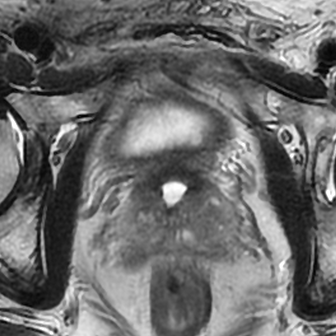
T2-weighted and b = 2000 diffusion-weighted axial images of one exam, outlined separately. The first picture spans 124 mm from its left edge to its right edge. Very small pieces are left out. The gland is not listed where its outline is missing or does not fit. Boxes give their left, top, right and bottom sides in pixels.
T2: lesion at box left=125, top=178, right=163, bottom=215.
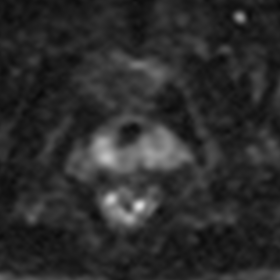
DWI: lesion at box left=83, top=123, right=126, bottom=180.
The lesion outlined on T2 is in the right anterior gland and measures 15 x 14 mm. The lesion outlined on DWI is in the right side of the gland.